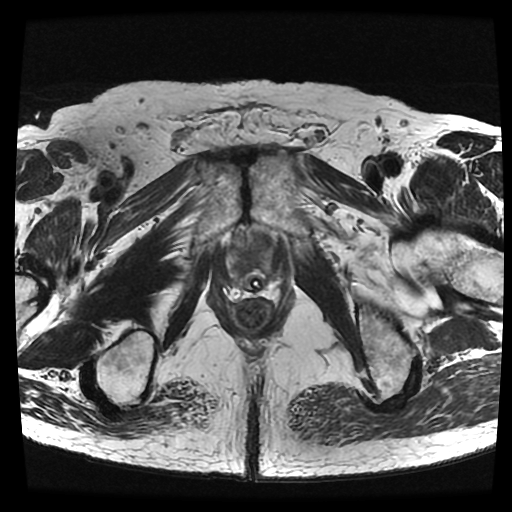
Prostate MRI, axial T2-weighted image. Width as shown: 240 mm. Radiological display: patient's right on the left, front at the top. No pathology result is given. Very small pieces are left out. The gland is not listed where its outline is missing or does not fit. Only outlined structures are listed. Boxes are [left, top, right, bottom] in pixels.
{"level": "apex", "prostate": "box [223, 230, 273, 291]", "lesion": "none outlined"}